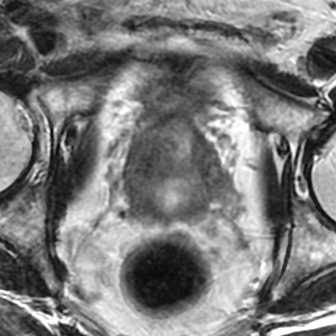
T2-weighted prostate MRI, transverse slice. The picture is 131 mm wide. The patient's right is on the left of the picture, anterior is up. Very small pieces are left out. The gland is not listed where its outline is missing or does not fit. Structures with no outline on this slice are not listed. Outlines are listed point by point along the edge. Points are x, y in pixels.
Periprostatic fat, in 2 parts: outline 132,61 145,81 146,102 122,162 122,187 87,249 66,265 63,214 91,151 105,88; outline 225,68 244,93 262,134 270,224 275,238 270,256 256,254 241,228 236,168 201,123 204,103. It lies on both sides of the gland. The lesion lies in the prostate region, across the midline: outline 151,123 180,144 181,163 193,134 212,137 223,153 223,184 194,224 155,225 127,206 123,152 129,138. It measures 42 x 38 mm.